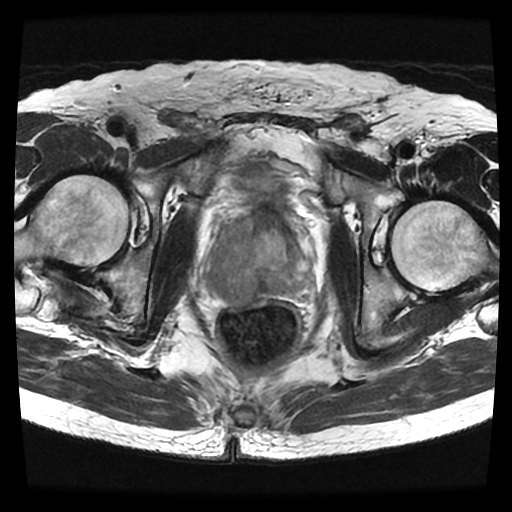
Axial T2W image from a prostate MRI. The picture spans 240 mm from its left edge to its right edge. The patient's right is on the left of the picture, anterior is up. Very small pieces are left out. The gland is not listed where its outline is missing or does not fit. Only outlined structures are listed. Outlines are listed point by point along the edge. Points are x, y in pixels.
- Position of the prostate: outline 256,192 275,194 294,206 309,225 319,276 318,298 307,309 277,303 224,309 206,302 195,290 194,272 210,233 230,208.
- Periprostatic fat: outline 253,155 282,155 294,161 323,190 328,203 330,238 324,291 318,289 321,259 307,222 293,206 268,193 249,195 231,208 217,223 194,263 193,250 210,181 225,165. It is outlined anterior to and on both sides of the prostate. Anterior midline fat thickness: 18 mm. Fat-to-gland area ratio on this slice: about 0.6.
- The lesion is in the gland on both sides of the midline, at outline 249,200 264,200 274,208 274,226 257,240 254,261 279,270 286,259 286,241 306,240 315,261 311,299 237,305 203,290 202,271 218,229. It measures 55 x 49 mm. It occupies about 65% of the gland on this slice.
- On this slice the prostate is 58 mm wide and 54 mm front to back.